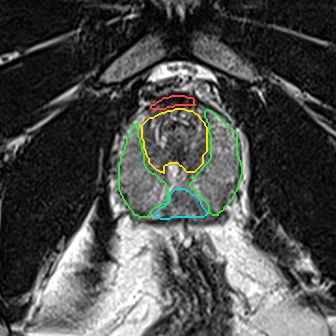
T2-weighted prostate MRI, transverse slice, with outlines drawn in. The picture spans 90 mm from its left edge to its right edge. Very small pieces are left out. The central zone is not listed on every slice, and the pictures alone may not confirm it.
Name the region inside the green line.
The peripheral zone (PZ).
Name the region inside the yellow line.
The transition zone.
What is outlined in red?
The anterior fibromuscular stroma (AFMS).
The gland measures 34 mm transverse by 34 mm anteroposterior on this slice. The peripheral zone is hyperintense to the transition zone.